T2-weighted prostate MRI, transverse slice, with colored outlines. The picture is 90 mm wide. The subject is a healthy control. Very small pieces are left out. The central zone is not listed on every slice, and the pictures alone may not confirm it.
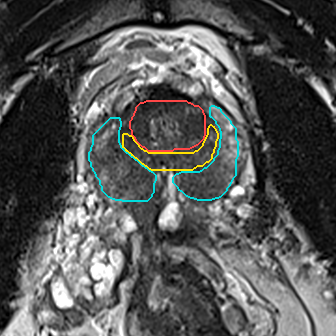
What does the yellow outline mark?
The central zone (CZ).
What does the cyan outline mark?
The peripheral zone (PZ).
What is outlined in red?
The transition zone.